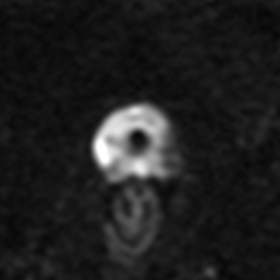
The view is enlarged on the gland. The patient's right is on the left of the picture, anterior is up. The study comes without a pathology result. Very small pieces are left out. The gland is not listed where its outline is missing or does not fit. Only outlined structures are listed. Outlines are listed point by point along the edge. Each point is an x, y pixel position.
DWI of the prostate at b = 1500 s/mm², axial slice. Prostate: outline 121,95 152,98 167,109 184,150 184,166 176,180 110,183 89,165 89,127 96,113. The lesion lies in the right side of the gland, crossing the midline: outline 107,119 129,122 133,127 131,151 163,153 167,157 167,169 153,177 131,177 118,173 114,164 102,165 96,152 96,137 99,127. It takes up about 35% of the gland's cross-section. Relative to the tissue around it, it is hyperintense.